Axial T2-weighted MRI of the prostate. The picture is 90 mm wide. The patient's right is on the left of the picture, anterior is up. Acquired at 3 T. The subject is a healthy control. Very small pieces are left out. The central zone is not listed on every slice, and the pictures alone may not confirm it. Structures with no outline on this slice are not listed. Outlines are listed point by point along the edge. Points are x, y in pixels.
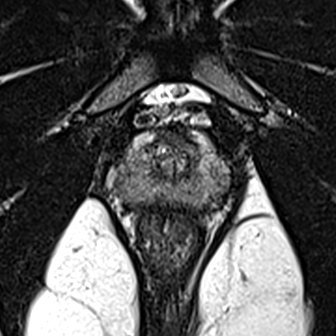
The peripheral zone (PZ) is at outline (144, 132) (153, 135) (153, 165) (164, 179) (191, 177) (200, 157) (192, 133) (212, 138) (228, 168) (224, 205) (215, 211) (190, 211) (171, 201) (129, 201) (119, 185) (119, 169) (130, 141). The anterior fibromuscular stroma is at outline (168, 123) (182, 123) (186, 134) (176, 134) (169, 130) (155, 130) (155, 127) (159, 129).